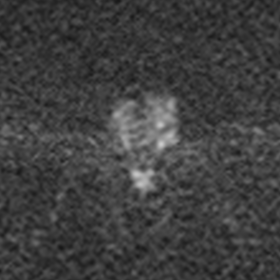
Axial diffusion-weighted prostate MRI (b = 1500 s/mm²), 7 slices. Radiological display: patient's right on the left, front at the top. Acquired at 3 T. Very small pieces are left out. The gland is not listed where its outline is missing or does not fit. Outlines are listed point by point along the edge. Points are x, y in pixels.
Picture 1. The prostate is at outline (140, 86) (171, 86) (182, 95) (188, 111) (188, 136) (180, 152) (154, 157) (148, 153) (124, 153) (116, 146) (109, 127) (111, 100) (125, 89).
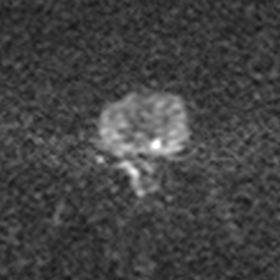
Picture 2. The prostate is at outline (127, 89) (181, 89) (189, 96) (193, 112) (190, 144) (177, 160) (122, 168) (94, 150) (86, 137) (89, 109) (98, 100).
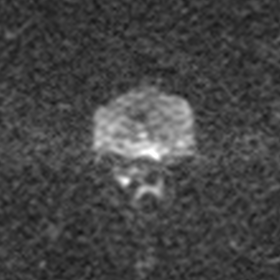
Picture 3. Prostate: outline (144, 81) (160, 81) (197, 104) (203, 126) (203, 151) (192, 165) (180, 170) (107, 173) (86, 152) (86, 115) (102, 94).
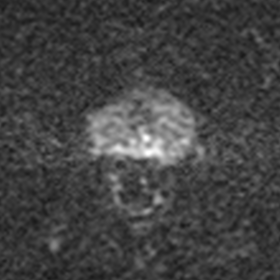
Picture 4. The prostate is at outline (145, 79) (170, 82) (195, 103) (203, 118) (203, 136) (198, 146) (184, 163) (174, 168) (96, 160) (83, 149) (84, 109) (120, 84).
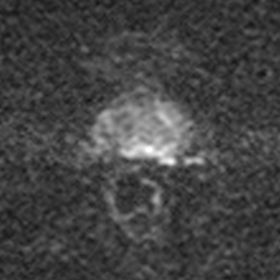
Picture 5. Position of the prostate: outline (145, 69) (182, 79) (203, 98) (216, 149) (202, 173) (187, 178) (158, 176) (150, 170) (101, 170) (78, 159) (76, 120) (127, 76). Lesion 1 lies in the posterior gland on both sides of the midline: outline (133, 132) (158, 132) (190, 143) (192, 163) (182, 170) (113, 163) (109, 157) (111, 146).
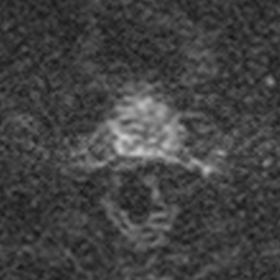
Picture 6. Position of the prostate: outline (137, 92) (162, 97) (190, 115) (198, 132) (198, 158) (187, 170) (181, 173) (124, 170) (104, 155) (106, 115) (121, 100).
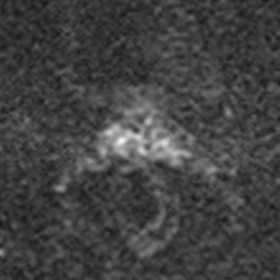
Picture 7. Lesion 2 lies in the prostate region, across the midline: outline (112, 117) (125, 117) (146, 132) (169, 130) (187, 145) (189, 166) (185, 170) (140, 168) (109, 160) (101, 147) (101, 126).
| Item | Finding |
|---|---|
| Gland | largest cross-section on picture 5 |
| Lesion 1 | posterior gland on both sides of the midline; picture 5; hyperintense to the adjacent tissue |
| Lesion 2 | prostate region, across the midline; picture 7 |